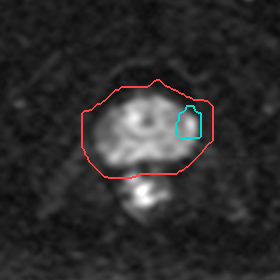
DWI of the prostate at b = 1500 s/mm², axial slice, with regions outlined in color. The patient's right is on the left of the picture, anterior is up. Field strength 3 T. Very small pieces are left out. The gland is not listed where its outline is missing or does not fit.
- Outlined in red: the prostate.
- The cyan line outlines a lesion in the left side of the gland.